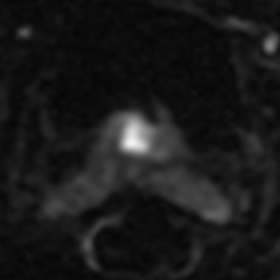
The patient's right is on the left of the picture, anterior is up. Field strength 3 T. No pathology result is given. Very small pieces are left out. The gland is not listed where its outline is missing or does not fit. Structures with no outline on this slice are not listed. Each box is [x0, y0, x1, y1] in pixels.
DWI of the prostate at b = 1500 s/mm², axial slice. Prostate gland: box [85, 103, 186, 184]. The lesion lies in the gland on both sides of the midline: box [116, 114, 155, 160]. Relative to the tissue around it, it is markedly hyperintense.